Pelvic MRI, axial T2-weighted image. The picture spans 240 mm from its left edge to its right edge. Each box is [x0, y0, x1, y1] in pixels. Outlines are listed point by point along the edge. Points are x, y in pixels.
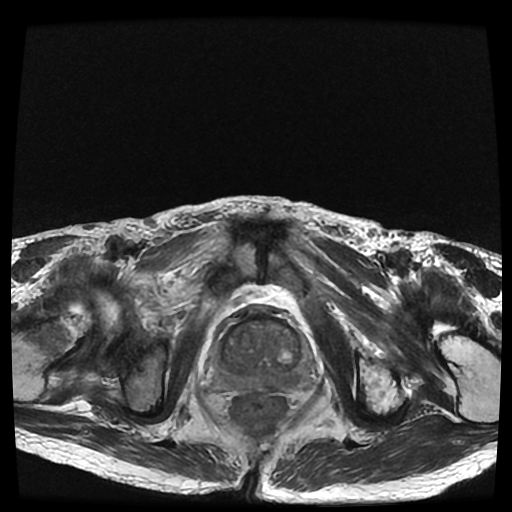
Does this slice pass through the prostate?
Yes.
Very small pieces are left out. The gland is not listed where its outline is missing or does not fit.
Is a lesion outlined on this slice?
Yes, one.
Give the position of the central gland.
Box [223, 316, 302, 376].
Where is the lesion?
Box [266, 370, 301, 390].
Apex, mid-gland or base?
Mid-gland.
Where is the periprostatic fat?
Outline 244,283 254,285 275,284 294,293 298,303 311,321 311,332 320,349 325,364 325,370 322,373 318,371 316,356 312,351 310,340 299,320 283,306 252,303 237,309 217,325 211,334 205,349 207,379 198,380 197,364 199,348 216,310 225,296.
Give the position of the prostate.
Box [205, 303, 316, 393].
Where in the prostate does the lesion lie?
In the left posterior peripheral zone.